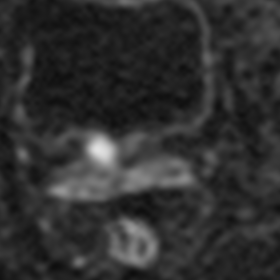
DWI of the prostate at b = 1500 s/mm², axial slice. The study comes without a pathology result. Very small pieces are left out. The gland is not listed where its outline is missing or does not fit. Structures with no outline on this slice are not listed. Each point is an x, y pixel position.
Findings: The lesion is in the prostate region, right of the midline, at (96, 146).